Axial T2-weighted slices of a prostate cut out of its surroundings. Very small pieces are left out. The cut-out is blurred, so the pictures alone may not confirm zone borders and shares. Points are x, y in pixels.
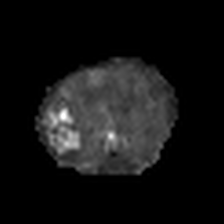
Picture 1. Position of the central gland: (121, 109).
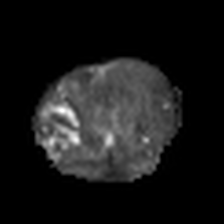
Picture 2. The central gland is at (119, 108).
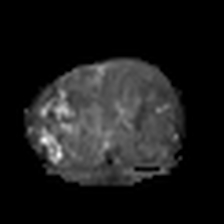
Picture 3. Central gland: (123, 109).
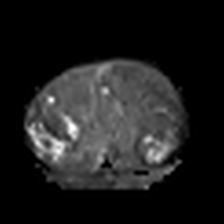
Picture 4. Position of the central gland: (124, 110).
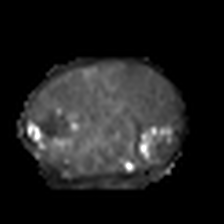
Picture 5. The central gland is at (95, 115).
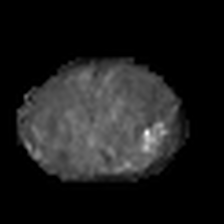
Picture 6. Central gland: (100, 119).
- About 90% of the outlined gland is central gland.
- About 10% of the outlined gland is peripheral zone.